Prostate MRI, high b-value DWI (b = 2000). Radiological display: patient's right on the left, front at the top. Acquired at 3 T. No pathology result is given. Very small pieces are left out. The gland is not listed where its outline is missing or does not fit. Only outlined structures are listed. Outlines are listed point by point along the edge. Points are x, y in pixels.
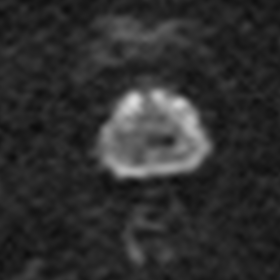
- Position of the prostate: outline (152, 76) (181, 81) (208, 103) (222, 134) (221, 158) (213, 171) (185, 181) (109, 185) (86, 161) (86, 123) (118, 81).
- This slice has no outlined lesion.